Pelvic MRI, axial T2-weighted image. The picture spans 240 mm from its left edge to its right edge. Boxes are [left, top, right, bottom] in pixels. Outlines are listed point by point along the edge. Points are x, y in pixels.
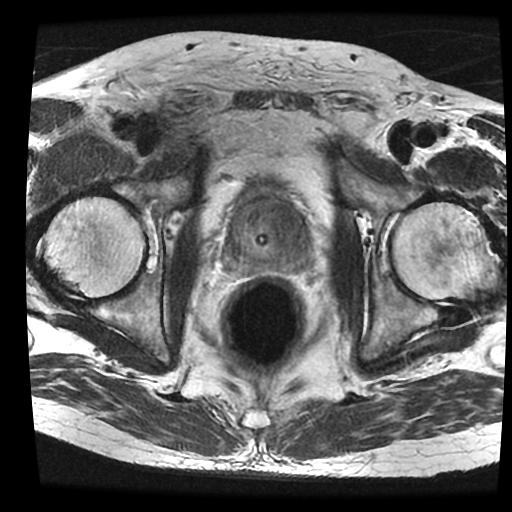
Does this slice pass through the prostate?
Yes.
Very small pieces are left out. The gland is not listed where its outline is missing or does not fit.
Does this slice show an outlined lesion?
Yes, two separate areas.
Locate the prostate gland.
Box [215, 179, 323, 281].
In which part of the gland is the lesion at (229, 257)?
In the right posterior gland.
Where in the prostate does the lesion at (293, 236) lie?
In the left side of the gland.
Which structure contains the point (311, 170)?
The periprostatic adipose tissue.
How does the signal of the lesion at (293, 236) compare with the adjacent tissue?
Mildly hypointense.